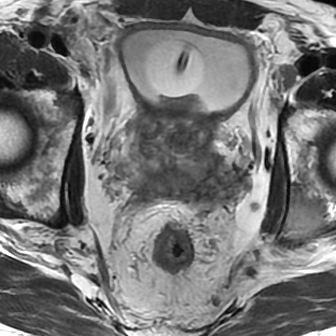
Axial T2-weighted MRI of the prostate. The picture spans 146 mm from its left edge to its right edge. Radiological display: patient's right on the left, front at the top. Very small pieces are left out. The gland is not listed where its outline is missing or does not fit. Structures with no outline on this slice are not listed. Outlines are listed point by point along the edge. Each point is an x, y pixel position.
The slice passes through the prostate at the base. The prostate gland is at outline (144, 110) (232, 124) (257, 171) (251, 199) (224, 210) (140, 201) (124, 185) (116, 150) (126, 123). The lesion lies in the gland on both sides of the midline: outline (190, 122) (209, 124) (219, 148) (250, 171) (245, 196) (203, 208) (143, 193) (170, 137). Size on this slice: 47 x 36 mm. It takes up about 55% of the gland's cross-section. It is mildly hypointense to the adjacent prostate tissue. On this slice the prostate is 60 mm wide and 43 mm front to back.